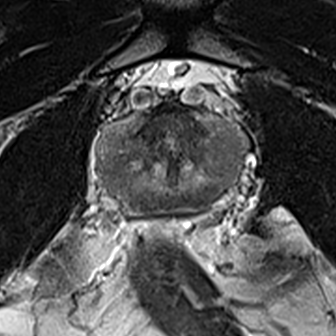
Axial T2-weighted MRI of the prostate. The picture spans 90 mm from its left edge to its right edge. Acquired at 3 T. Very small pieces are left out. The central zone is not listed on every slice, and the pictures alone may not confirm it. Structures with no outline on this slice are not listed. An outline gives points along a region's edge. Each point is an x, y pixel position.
The peripheral zone (PZ) lies on both sides: on the right at outline (134, 111) (145, 113) (140, 125) (142, 158) (144, 169) (156, 180) (156, 191) (139, 205) (137, 213) (130, 215) (103, 189) (95, 156) (103, 132); on the left at outline (197, 111) (231, 122) (243, 135) (243, 170) (238, 182) (209, 206) (201, 203) (195, 180) (197, 167) (210, 153) (206, 126). The transition zone (TZ) is at outline (177, 110) (205, 124) (209, 153) (181, 177) (156, 177) (141, 158) (140, 128) (148, 116). Anterior fibromuscular stroma (AFMS): outline (160, 103) (183, 103) (193, 111) (150, 116) (152, 109). On this slice the prostate is 40 mm wide and 30 mm front to back. The peripheral zone is hyperintense to the transition zone.